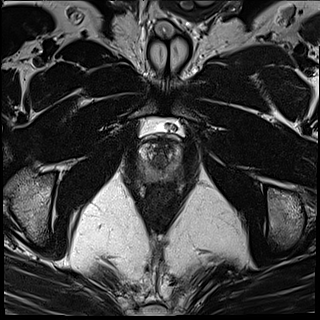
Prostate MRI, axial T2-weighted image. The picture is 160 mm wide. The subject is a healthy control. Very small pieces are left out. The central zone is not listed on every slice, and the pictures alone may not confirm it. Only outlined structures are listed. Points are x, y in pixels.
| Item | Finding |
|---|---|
| Peripheral zone | (150, 174) |
| Transition zone (TZ) | (160, 155) |
| Anterior fibromuscular stroma (AFMS) | (167, 142) |
| Transition zone share | about 35% of the gland's area |
| Peripheral zone signal | hyperintense to the transition zone |